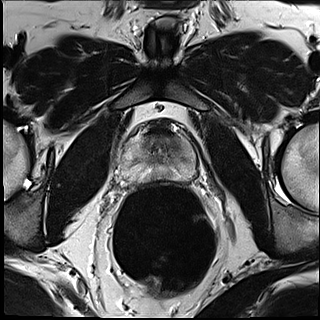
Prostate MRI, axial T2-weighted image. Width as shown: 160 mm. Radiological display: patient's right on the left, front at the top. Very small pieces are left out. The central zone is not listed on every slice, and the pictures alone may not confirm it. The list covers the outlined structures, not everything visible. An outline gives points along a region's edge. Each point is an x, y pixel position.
The peripheral zone (PZ) lies on both sides: on the right at outline 137,135 142,135 142,150 152,166 139,182 134,182 125,176 122,157 125,144; on the left at outline 184,137 195,154 193,173 188,180 182,180 181,175 171,168 171,162 181,152. Position of the transition zone: outline 146,135 178,137 182,151 167,163 153,163 142,149. The central zone is at outline 158,166 170,168 178,172 181,178 176,182 156,181 141,184 140,179. The anterior fibromuscular stroma is at outline 149,129 162,129 171,132 173,136 160,135 143,136 142,134. On this slice the prostate is 36 mm wide and 27 mm front to back. The transition zone makes up about 30% of the gland's cross-section. The peripheral zone has higher T2 signal than the transition zone.